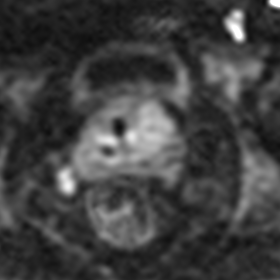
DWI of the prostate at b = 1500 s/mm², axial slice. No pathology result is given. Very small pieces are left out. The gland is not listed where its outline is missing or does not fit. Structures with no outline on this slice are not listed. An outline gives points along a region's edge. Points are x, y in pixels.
Findings: The prostate is at outline 122,81 151,81 184,102 198,137 198,183 187,200 165,204 145,194 80,197 62,183 58,153 69,120 91,98. No lesion is outlined on this slice.